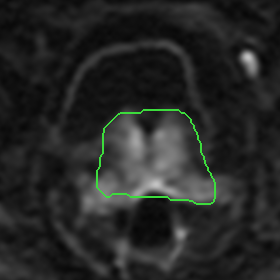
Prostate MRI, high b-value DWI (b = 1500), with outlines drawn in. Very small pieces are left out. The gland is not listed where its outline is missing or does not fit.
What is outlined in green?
The prostate.